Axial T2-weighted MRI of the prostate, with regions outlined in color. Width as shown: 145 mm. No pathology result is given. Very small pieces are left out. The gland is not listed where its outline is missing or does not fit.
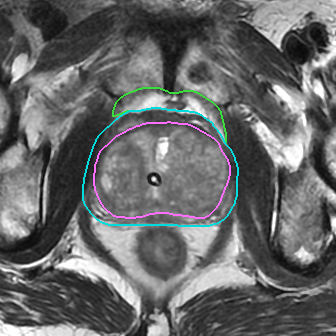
{"magenta": "central gland", "green": "periprostatic fat", "cyan": "prostate"}